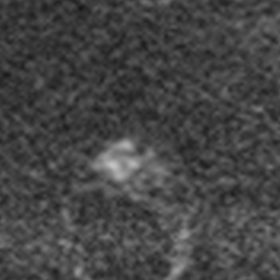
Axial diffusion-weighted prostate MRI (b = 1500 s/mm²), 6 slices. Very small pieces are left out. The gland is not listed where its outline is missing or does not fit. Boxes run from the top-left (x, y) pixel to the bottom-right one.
Picture 1. Position of the prostate: box (82, 124) to (193, 210). The lesion (left side of the gland, crossing the midline): box (120, 146) to (180, 204).
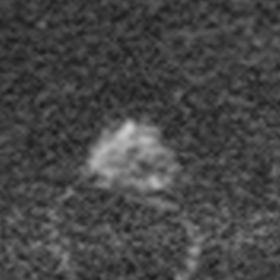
Picture 2. Prostate: box (75, 102) to (203, 213). The lesion is in the left side of the gland, crossing the midline, at box (123, 134) to (187, 201).
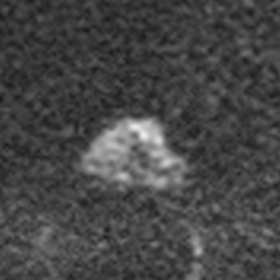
Picture 3. Prostate: box (72, 105) to (212, 210). The lesion is in the left side of the gland, at box (139, 137) to (196, 194).
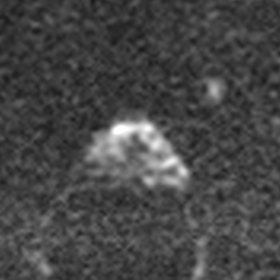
Picture 4. Prostate: box (75, 102) to (209, 216). The lesion is in the left side of the gland, at box (136, 134) to (196, 201).
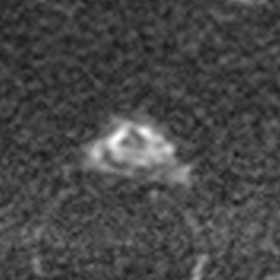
Picture 5. The prostate is at box (72, 102) to (209, 204). The lesion (left side of the gland): box (139, 127) to (193, 188).
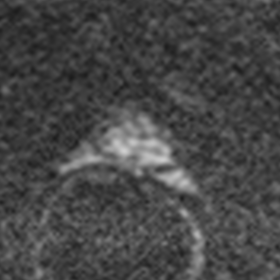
Picture 6. Prostate: box (85, 92) to (190, 185). The lesion lies in the prostate region, mostly left of the midline: box (120, 134) to (174, 169).
{"lesion": "left side of the gland; pictures 1 to 6, largest on picture 2"}